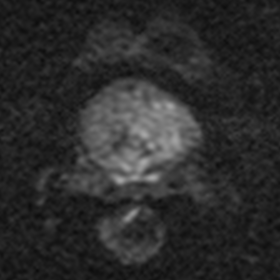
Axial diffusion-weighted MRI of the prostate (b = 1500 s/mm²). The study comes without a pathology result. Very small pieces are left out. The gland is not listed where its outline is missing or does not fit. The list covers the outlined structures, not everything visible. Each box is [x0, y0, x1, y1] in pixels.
The prostate gland is at box [74, 74, 201, 184]. This slice has no outlined lesion.